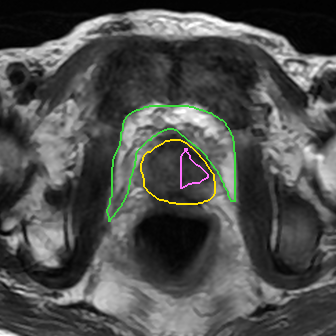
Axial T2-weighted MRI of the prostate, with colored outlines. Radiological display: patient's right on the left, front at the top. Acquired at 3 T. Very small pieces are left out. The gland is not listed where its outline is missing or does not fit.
The green line outlines the periprostatic adipose tissue. Yellow: the prostate. The magenta line outlines a lesion in the left side of the gland.
This slice is at the mid-gland.